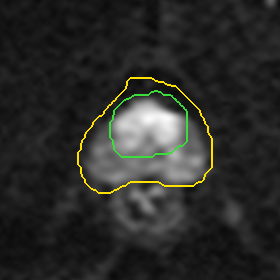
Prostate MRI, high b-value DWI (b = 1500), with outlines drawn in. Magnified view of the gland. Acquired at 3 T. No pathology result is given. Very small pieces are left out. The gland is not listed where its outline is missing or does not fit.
Outlines: Outlined in yellow: the prostate. Green: a lesion in the gland on both sides of the midline.
Relative to the tissue around it, the lesion is markedly hyperintense.